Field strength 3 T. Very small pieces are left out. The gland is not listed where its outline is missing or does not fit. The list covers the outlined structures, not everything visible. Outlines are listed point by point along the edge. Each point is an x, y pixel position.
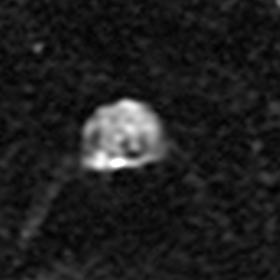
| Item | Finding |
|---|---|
| Study | Prostate MRI, high b-value DWI (b = 1500) |
| Prostate gland | outline 108,89 128,89 158,109 172,145 168,160 149,173 125,177 110,187 87,187 75,177 68,160 74,120 |
| Lesion | gland on both sides of the midline; outline 113,105 142,112 159,130 159,149 149,160 128,161 116,173 97,174 81,166 84,126; about 55% of the gland's cross-section |